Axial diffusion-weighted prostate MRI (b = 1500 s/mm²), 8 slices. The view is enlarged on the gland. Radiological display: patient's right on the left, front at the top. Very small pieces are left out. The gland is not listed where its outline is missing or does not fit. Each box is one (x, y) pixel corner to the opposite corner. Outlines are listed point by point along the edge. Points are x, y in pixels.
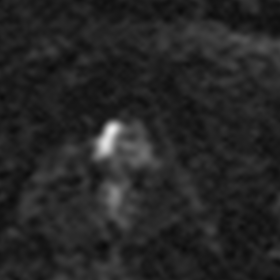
Picture 1. Position of the prostate: box (73, 96) to (167, 183). The lesion lies in the right side of the gland: box (84, 111) to (126, 168).
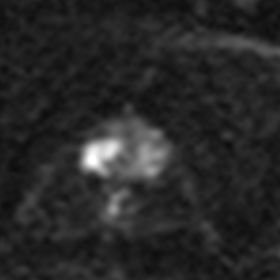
Picture 2. Position of the prostate: box (73, 96) to (179, 187). The lesion is in the right side of the gland, at box (80, 130) to (133, 172).
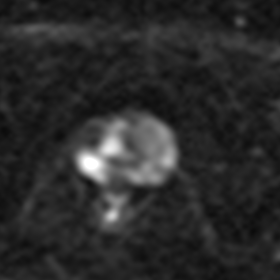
Picture 3. Position of the prostate: box (69, 111) to (182, 187). The lesion lies in the right side of the gland: outline 116,119 129,124 129,155 113,161 110,174 97,179 77,167 77,154 90,152 102,140 107,124.
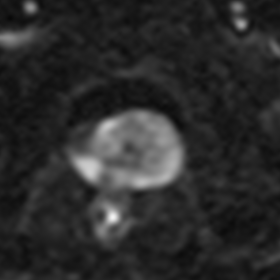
Picture 4. Position of the prostate: box (58, 104) to (194, 191). The lesion is in the right posterior gland, at (86, 163).
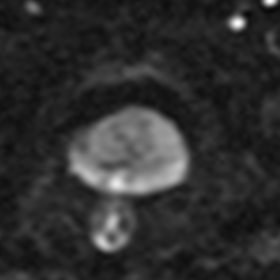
Picture 5. The prostate is at box (65, 104) to (198, 202).
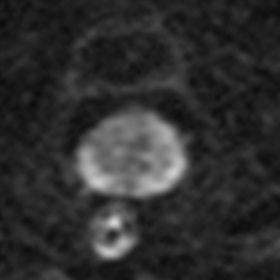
Picture 6. The prostate is at box (69, 96) to (194, 198).
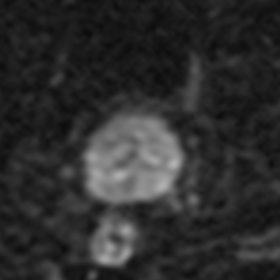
Picture 7. The prostate is at box (80, 111) to (186, 206).
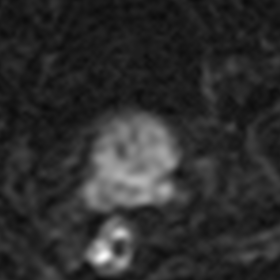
Picture 8. The prostate is at box (80, 107) to (186, 210).
The prostate has its largest area on picture 5. The lesion: right side of the gland, outlined on pictures 1 to 4; markedly hyperintense to the adjacent tissue on picture 1.